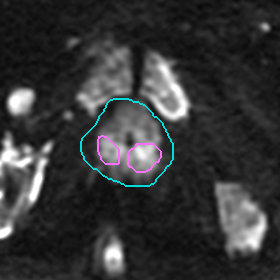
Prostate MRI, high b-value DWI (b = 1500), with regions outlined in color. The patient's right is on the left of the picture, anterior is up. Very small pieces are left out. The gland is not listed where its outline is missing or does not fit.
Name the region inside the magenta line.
A lesion in the posterior gland on both sides of the midline, in 2 parts on this slice.
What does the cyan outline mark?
The prostate gland.
Relative to the tissue around it, the lesion is markedly hyperintense.